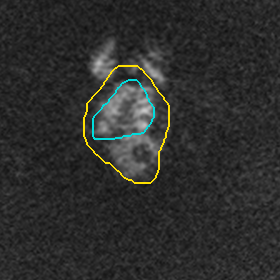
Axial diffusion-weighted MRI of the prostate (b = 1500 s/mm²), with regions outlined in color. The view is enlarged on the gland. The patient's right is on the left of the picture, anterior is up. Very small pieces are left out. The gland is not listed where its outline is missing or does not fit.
Outlines: The yellow line outlines the prostate. The cyan line outlines a lesion in the gland on both sides of the midline.
Relative to the tissue around it, the lesion is hyperintense.